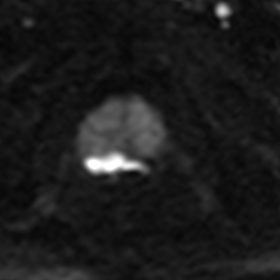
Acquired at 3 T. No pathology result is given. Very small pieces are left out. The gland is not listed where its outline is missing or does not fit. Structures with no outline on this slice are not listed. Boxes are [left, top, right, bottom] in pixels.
Axial diffusion-weighted MRI of the prostate (b = 1500 s/mm²). Prostate: box [62, 94, 169, 195]. The lesion lies in the posterior gland on both sides of the midline: box [81, 140, 157, 186]. It occupies about 30% of the gland on this slice. Relative to the tissue around it, it is markedly hyperintense.